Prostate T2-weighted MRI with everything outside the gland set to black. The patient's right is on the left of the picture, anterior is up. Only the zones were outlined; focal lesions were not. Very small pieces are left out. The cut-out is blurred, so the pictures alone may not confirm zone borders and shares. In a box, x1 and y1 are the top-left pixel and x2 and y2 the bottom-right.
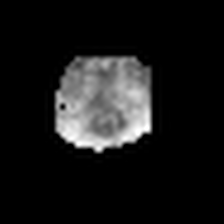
Picture 1. The central gland is at box x1=60 y1=57 x2=151 y2=133.
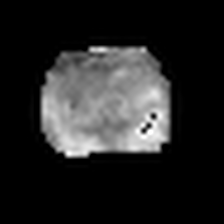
Picture 2. Central gland: box x1=51 y1=47 x2=161 y2=143.
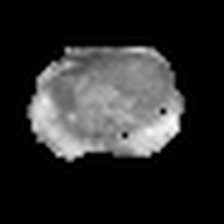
Picture 3. Central gland: box x1=51 y1=47 x2=175 y2=138.
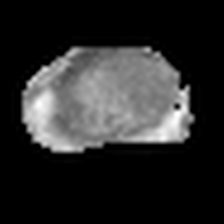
Picture 4. Central gland: box x1=51 y1=47 x2=180 y2=138.
{"central gland": "about 70% of the outlined gland", "peripheral zone": "about 30% of the outlined gland"}